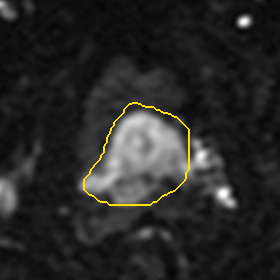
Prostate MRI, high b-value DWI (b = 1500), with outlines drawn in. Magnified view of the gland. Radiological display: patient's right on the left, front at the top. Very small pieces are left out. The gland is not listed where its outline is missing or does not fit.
The yellow line outlines the prostate.